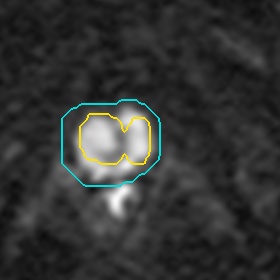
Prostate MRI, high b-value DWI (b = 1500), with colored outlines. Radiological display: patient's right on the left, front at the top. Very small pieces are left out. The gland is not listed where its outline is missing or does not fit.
Outlined in cyan: the prostate. Outlined in yellow: a lesion in the gland on both sides of the midline.
The lesion is markedly hyperintense to the adjacent prostate tissue.